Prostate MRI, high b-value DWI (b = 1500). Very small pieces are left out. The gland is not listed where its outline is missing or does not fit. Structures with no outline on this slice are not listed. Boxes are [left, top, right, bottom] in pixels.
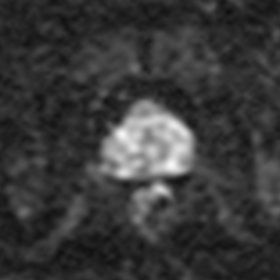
The prostate gland is at box [90, 89, 201, 190]. No lesion is outlined on this slice.